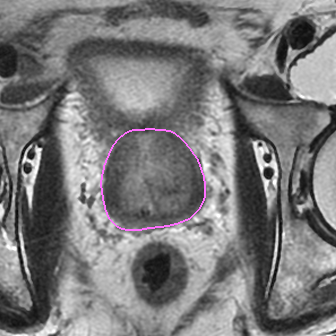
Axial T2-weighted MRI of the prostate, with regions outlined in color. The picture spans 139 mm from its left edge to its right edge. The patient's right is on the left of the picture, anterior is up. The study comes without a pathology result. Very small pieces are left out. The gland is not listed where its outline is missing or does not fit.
Outlines: Magenta: the prostate gland.
On this slice the prostate is 42 mm wide and 41 mm front to back.